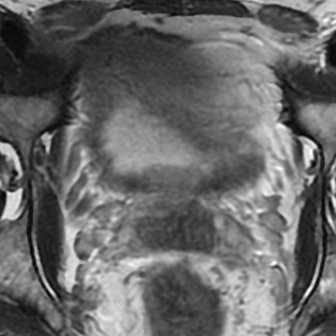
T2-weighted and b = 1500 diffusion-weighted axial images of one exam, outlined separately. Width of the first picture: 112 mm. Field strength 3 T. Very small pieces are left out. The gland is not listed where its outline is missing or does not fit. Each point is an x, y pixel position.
T2: lesion at (188, 232).
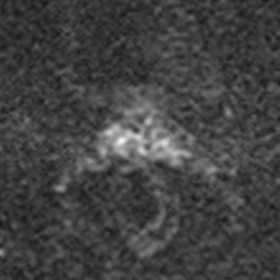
DWI: lesion at (125, 142).
The lesion outlined on T2 is in the prostate region, across the midline and measures 30 x 22 mm. The lesion outlined on DWI is in the prostate region, across the midline.